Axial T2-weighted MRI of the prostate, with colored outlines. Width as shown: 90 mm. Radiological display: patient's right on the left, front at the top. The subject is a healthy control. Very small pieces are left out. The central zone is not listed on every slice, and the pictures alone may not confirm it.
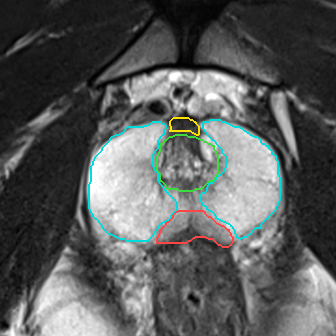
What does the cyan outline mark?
The peripheral zone.
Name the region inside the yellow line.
The anterior fibromuscular stroma (AFMS).
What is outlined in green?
The transition zone.
The gland measures 51 mm transverse by 35 mm anteroposterior on this slice. About 15% of the gland's area here is transition zone. The peripheral zone has higher T2 signal than the transition zone.